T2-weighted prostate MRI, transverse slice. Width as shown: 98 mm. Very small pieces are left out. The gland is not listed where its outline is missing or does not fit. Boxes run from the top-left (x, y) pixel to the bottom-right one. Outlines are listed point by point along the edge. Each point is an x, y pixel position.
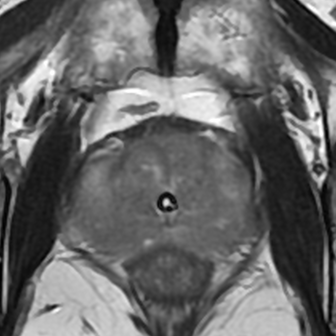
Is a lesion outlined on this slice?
No.
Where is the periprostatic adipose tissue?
Outline 137,63 170,76 213,71 226,78 248,117 247,141 189,107 177,107 118,123 76,148 75,126 85,105.
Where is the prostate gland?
Box (61, 110) to (261, 262).
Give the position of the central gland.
Box (108, 117) to (223, 227).
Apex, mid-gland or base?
Mid-gland.